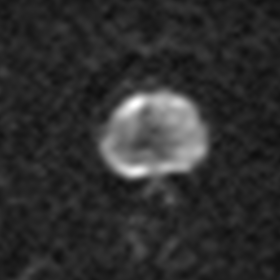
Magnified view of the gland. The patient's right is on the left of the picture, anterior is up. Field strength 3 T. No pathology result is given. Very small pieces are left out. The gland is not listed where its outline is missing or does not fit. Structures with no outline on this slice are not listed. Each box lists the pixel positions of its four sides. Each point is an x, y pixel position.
DWI of the prostate at b = 2000 s/mm², axial slice. Prostate: box left=90, top=85, right=222, bottom=181. The lesion (right anterior gland): (137, 112).